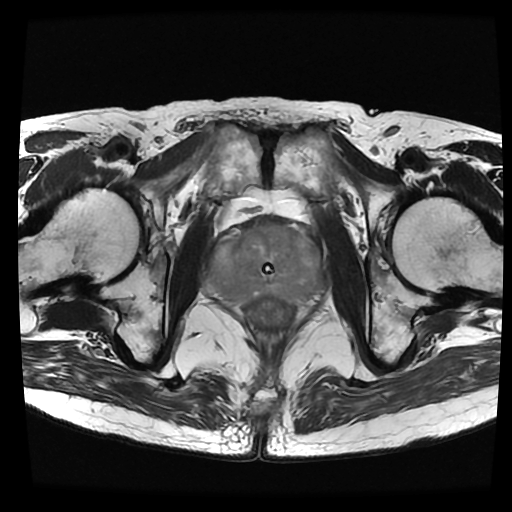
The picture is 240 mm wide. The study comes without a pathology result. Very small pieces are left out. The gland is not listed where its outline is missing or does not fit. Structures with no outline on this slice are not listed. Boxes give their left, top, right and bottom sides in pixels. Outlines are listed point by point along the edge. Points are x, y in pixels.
Axial T2W image from a prostate MRI. The slice passes through the prostate at the mid-gland. The prostate gland is at box left=202, top=211, right=327, bottom=306. The central gland is at box left=231, top=215, right=303, bottom=284. Periprostatic fat: outline (249, 182) (270, 190) (283, 187) (304, 190) (317, 212) (318, 230) (293, 214) (274, 208) (233, 220) (211, 234) (211, 221) (217, 207). It is outlined anterior to the prostate. No lesion is outlined on this slice. On this slice the prostate is 59 mm wide and 45 mm front to back.